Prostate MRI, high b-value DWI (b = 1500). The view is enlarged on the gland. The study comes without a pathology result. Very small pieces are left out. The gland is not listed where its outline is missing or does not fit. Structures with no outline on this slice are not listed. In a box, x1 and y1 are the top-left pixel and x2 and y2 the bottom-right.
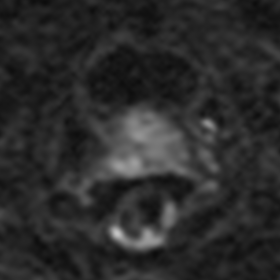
Prostate: box x1=94 y1=106 x2=194 y2=179. This slice has no outlined lesion.